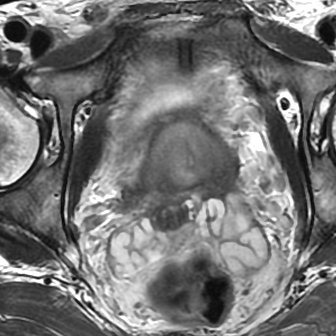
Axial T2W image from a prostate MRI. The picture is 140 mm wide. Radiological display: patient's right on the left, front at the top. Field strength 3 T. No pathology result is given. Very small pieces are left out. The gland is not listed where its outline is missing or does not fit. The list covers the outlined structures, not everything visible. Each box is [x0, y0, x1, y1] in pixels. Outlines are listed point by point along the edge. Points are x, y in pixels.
Position of the prostate gland: box [129, 113, 243, 230]. The central gland is at box [152, 125, 215, 186]. Lesion 1 (right posterior gland): outline 143,161 148,162 154,172 166,183 177,187 176,195 171,199 173,200 182,200 188,203 188,213 180,222 160,223 156,220 158,206 167,201 168,198 151,205 143,203 141,196. It measures 30 x 15 mm. Relative to the tissue around it, it is mildly hypointense. Lesion 2 lies in the left side of the gland: box [205, 147, 237, 197]. It measures 24 x 12 mm. It is mildly hypointense to the adjacent prostate tissue.